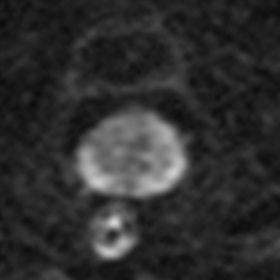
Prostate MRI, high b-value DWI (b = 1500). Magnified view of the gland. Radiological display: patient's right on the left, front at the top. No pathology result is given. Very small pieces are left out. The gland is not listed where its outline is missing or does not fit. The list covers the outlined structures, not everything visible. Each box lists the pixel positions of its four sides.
- The prostate gland is at box left=69, top=96, right=194, bottom=198.
- No lesion is outlined on this slice.